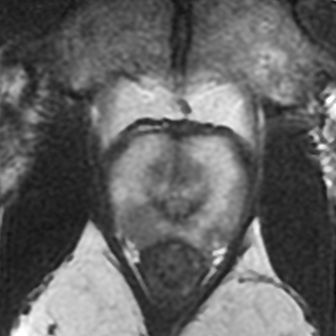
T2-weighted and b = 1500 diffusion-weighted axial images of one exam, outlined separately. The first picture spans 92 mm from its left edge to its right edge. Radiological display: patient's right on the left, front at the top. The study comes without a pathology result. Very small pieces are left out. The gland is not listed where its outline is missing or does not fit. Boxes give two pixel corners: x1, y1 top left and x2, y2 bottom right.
T2: lesion at box x1=117 y1=201 x2=161 y2=239.
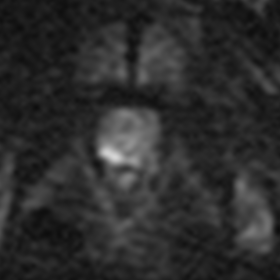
DWI: lesion at box x1=93 y1=131 x2=146 y2=167.
The lesion outlined on T2 is in the right posterior peripheral zone and measures 13 x 10 mm. The lesion outlined on DWI is in the right posterior gland.